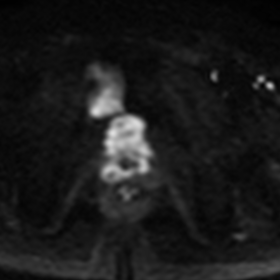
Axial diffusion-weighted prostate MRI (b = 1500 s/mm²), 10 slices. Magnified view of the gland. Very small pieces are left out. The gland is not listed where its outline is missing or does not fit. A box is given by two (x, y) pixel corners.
Picture 1. Prostate gland: box (96, 108)-(160, 187). The lesion (gland on both sides of the midline): box (106, 116)-(156, 161).
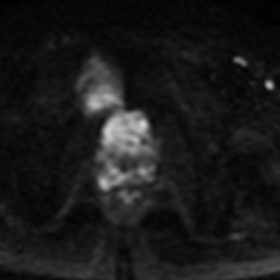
Picture 2. Prostate gland: box (87, 101)-(160, 196). The lesion (right anterior gland, crossing the midline): box (94, 106)-(151, 156).
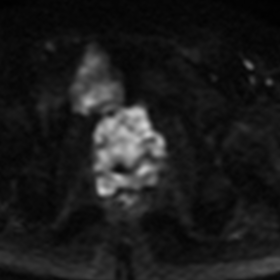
Picture 3. Position of the prostate gland: box (87, 97)-(175, 203). The lesion (gland on both sides of the midline): box (91, 106)-(167, 186).
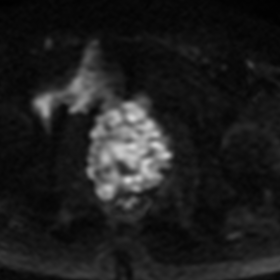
Picture 4. The prostate gland is at box (80, 97)-(179, 208). The lesion is in the gland on both sides of the midline, at box (89, 104)-(172, 201).
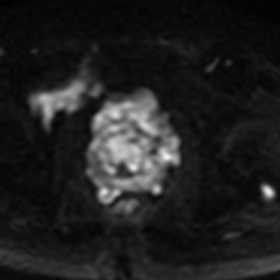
Picture 5. Position of the prostate gland: box (82, 82)-(186, 210). The lesion is in the gland on both sides of the midline, at box (89, 89)-(182, 177).
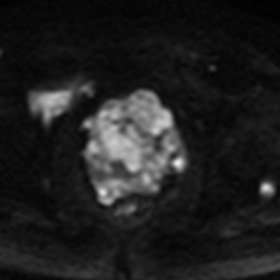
Picture 6. Prostate gland: box (77, 85)-(194, 213). The lesion (right side of the gland, crossing the midline): box (84, 97)-(172, 177).
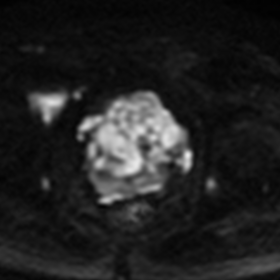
Picture 7. Position of the prostate gland: box (72, 85)-(201, 208). The lesion (gland on both sides of the midline): box (80, 92)-(189, 175).
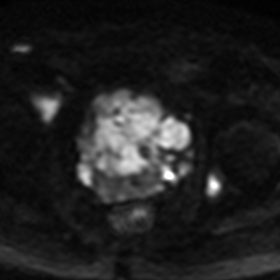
Picture 8. Prostate gland: box (72, 85)-(196, 208). The lesion is in the gland on both sides of the midline, at box (82, 106)-(189, 177).
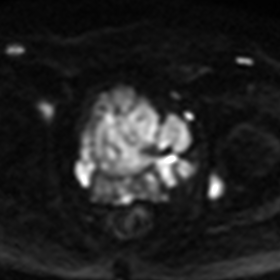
Picture 9. Prostate gland: box (70, 85)-(203, 210). The lesion is in the gland on both sides of the midline, at box (89, 97)-(194, 177).
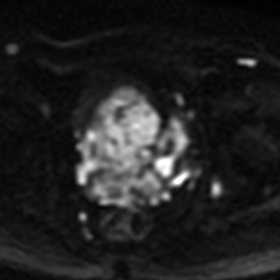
Picture 10. The prostate gland is at box (72, 78)-(208, 218). The lesion is in the midline anterior gland, at box (120, 99)-(158, 149).
Summary: The lesion: gland on both sides of the midline, outlined on pictures 1 to 10; markedly hyperintense to the adjacent tissue on picture 7.